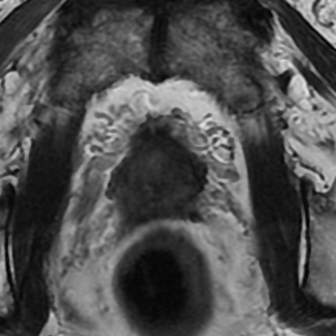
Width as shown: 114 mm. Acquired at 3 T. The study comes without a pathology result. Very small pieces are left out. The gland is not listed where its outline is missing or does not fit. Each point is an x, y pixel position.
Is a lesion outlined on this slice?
Yes, one.
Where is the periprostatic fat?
(116, 111).
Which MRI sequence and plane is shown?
Axial T2-weighted MRI of the prostate.
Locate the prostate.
(160, 180).
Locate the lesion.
(172, 200).
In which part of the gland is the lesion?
In the prostate region, across the midline.